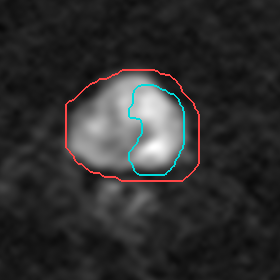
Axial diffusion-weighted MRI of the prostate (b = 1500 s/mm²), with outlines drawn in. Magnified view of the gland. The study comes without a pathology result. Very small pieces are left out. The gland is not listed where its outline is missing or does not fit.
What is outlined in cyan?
A lesion in the left side of the gland.
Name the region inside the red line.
The prostate gland.
Relative to the tissue around it, the lesion is hyperintense.